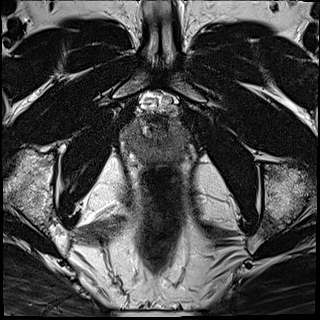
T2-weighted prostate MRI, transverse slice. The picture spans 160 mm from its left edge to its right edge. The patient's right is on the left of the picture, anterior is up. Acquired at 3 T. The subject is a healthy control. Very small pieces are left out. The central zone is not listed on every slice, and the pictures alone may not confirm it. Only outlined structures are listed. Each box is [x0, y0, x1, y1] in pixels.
The peripheral zone (PZ) is at box [124, 120, 187, 165]. Position of the transition zone (TZ): box [139, 118, 171, 141]. Position of the anterior fibromuscular stroma: box [141, 113, 169, 121]. On this slice the prostate is 32 mm wide and 26 mm front to back. The transition zone makes up about 20% of the gland's cross-section.